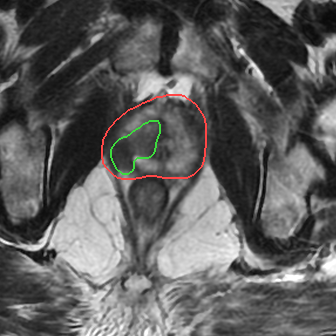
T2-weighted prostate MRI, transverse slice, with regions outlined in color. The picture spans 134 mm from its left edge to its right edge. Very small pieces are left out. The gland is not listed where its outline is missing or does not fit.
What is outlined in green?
A lesion in the right side of the gland.
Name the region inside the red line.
The prostate gland.
Level: apex. Relative to the tissue around it, the lesion is mildly hypointense.